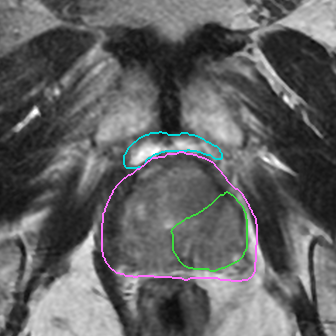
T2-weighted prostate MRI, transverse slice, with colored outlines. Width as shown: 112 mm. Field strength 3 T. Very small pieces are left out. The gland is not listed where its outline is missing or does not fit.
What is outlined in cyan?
The periprostatic fat.
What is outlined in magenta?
The prostate.
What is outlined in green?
A lesion in the left posterior gland.
The gland measures 51 mm transverse by 42 mm anteroposterior on this slice.